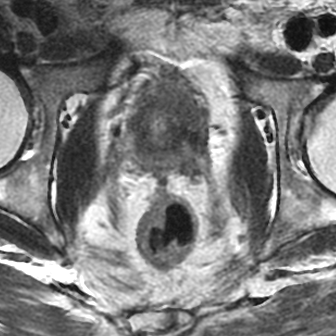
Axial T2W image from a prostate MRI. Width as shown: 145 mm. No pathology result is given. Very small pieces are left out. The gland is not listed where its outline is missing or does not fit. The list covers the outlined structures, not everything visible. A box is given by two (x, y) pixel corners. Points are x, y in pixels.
Level: mid-gland. Prostate gland: box (120, 70)-(218, 182). The periprostatic fat is at (213, 73). It lies anterior to and on both sides of the gland. In the midline the fat in front of the gland is 7 mm thick. Its area is about 0.9 times that of the gland on this slice. The lesion lies in the left side of the gland, crossing the midline: box (138, 82)-(212, 177). Size on this slice: 43 x 30 mm. It takes up about 50% of the gland's cross-section. On this slice the prostate is 42 mm wide and 48 mm front to back.